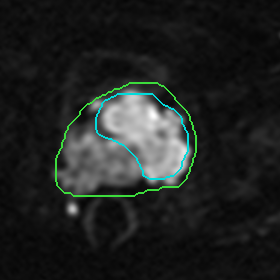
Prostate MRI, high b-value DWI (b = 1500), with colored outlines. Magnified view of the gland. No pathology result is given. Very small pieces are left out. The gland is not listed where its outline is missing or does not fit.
Green: the prostate. Outlined in cyan: a lesion in the left side of the gland, crossing the midline.
Relative to the tissue around it, the lesion is markedly hyperintense.